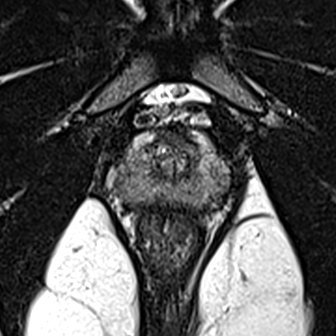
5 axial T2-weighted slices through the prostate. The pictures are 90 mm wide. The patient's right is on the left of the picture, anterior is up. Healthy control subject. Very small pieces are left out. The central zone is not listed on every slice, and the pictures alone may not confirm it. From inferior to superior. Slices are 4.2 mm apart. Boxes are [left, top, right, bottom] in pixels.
Picture 1. The anterior fibromuscular stroma (AFMS) is at box [155, 123, 186, 134].
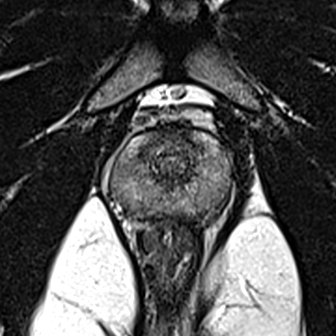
Picture 2. Anterior fibromuscular stroma (AFMS): box [149, 125, 186, 134].
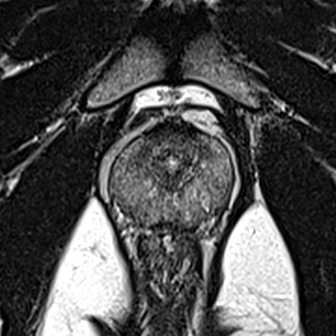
Picture 3. Position of the anterior fibromuscular stroma (AFMS): box [146, 125, 198, 138].
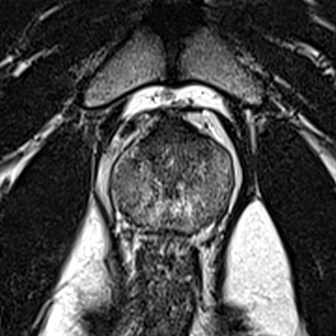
Picture 4. Position of the anterior fibromuscular stroma (AFMS): box [148, 132, 195, 143].
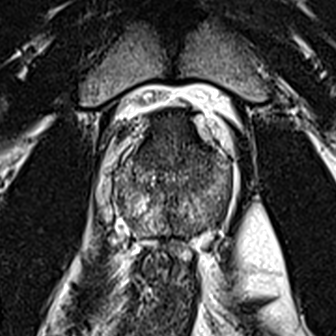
Picture 5. Position of the anterior fibromuscular stroma (AFMS): box [147, 129, 201, 142].
Largest cross-section: about 33 x 27 mm (transverse x anteroposterior). The transition zone accounts for about 25% of the outlined gland volume. About 65% of the outlined gland is peripheral zone.